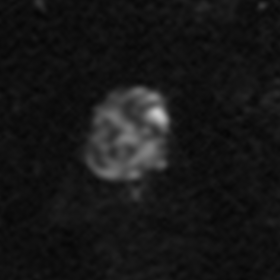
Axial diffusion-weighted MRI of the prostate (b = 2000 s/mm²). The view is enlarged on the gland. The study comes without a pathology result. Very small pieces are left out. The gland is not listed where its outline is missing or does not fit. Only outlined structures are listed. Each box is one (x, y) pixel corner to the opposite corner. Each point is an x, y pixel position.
Findings: Position of the prostate gland: box (77, 84) to (179, 186). The lesion is in the left anterior gland, at (156, 116). It is markedly hyperintense to the adjacent prostate tissue.